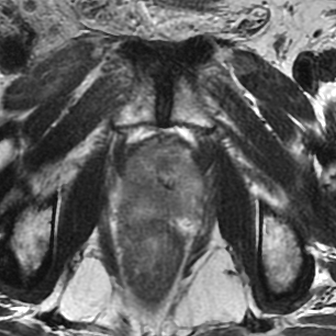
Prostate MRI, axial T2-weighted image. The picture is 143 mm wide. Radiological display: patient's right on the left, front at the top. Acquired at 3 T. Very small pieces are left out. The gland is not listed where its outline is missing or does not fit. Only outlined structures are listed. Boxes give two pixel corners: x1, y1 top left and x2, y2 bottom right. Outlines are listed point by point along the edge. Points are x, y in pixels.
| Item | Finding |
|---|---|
| Level | apex |
| Prostate gland | box x1=120 y1=139 x2=204 y2=221 |
| Periprostatic adipose tissue | outline 145,126 165,129 185,126 193,131 200,145 191,148 173,133 154,135 143,141 128,143 126,136 121,131; anterior to the gland |
| Lesion | right side of the gland, crossing the midline; box x1=123 y1=156 x2=185 y2=218; 32 x 19 mm; about 40% of the gland's cross-section; mildly hypointense to the adjacent tissue |
| Gland size | 36 x 35 mm (transverse x anteroposterior) |